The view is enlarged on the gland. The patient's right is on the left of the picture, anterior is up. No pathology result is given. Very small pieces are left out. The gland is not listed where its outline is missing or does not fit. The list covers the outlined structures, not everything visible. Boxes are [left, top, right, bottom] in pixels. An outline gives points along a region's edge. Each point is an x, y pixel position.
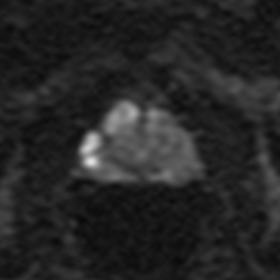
DWI of the prostate at b = 1500 s/mm², axial slice. Prostate gland: box [68, 87, 203, 192]. The lesion is in the right side of the gland, at outline 118,97 126,97 135,105 139,122 103,151 97,172 84,172 75,152 75,140. Relative to the tissue around it, it is hyperintense.